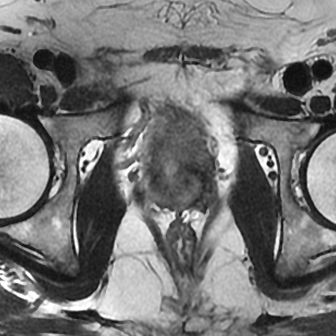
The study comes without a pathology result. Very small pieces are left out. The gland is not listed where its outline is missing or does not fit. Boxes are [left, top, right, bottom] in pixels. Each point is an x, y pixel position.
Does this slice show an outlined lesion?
Yes, two separate areas.
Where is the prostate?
Box [139, 113, 225, 217].
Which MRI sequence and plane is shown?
Axial T2-weighted MRI of the prostate.
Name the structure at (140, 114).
The periprostatic fat.
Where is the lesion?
Box [154, 113, 204, 147]; box [181, 146, 219, 210].
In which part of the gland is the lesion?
In the left side of the gland, crossing the midline, in 2 parts on this slice.